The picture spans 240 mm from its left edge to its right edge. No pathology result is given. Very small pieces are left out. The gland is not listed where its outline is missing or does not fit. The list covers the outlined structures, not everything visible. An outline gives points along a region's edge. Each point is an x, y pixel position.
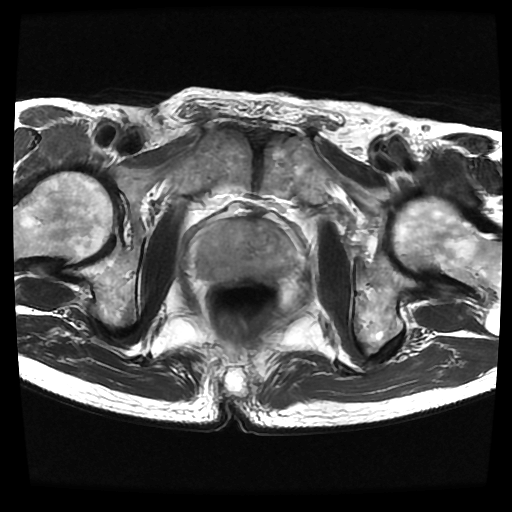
{"study": "Axial T2W image from a prostate MRI", "level": "mid-gland", "prostate": "outline (240, 202) (275, 211) (305, 232) (311, 265) (300, 281) (209, 292) (184, 282) (178, 248) (185, 228)", "periprostatic fat": "outline (216, 188) (231, 192) (274, 192) (309, 207) (320, 225) (320, 263) (316, 277) (311, 279) (313, 258) (306, 230) (292, 214) (254, 200) (232, 200) (196, 215) (178, 236) (181, 217) (189, 202) (198, 194); anterior to and on both sides of the gland; 0.3 times the gland's area", "lesion": "posterior gland on both sides of the midline; outline (205, 233) (225, 252) (246, 249) (263, 257) (277, 249) (291, 251) (297, 256) (296, 267) (280, 280) (200, 283) (194, 274) (195, 249); 49 x 24 mm; about 35% of the gland's cross-section; mildly hypointense to the adjacent tissue", "gland size": "61 x 41 mm (transverse x anteroposterior)"}